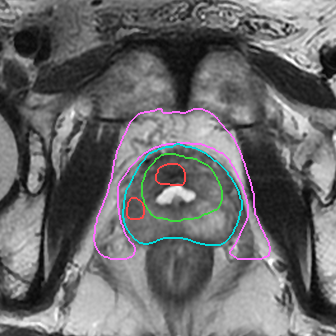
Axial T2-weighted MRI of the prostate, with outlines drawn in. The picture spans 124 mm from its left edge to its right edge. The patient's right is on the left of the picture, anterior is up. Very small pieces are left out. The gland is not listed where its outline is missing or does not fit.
Outlines: Outlined in green: the central gland. Outlined in magenta: the periprostatic fat. Cyan: the prostate gland. The red line outlines a lesion in the right anterior central gland and a lesion in the right posterior peripheral zone.
Level: mid-gland. On this slice the prostate is 43 mm wide and 37 mm front to back.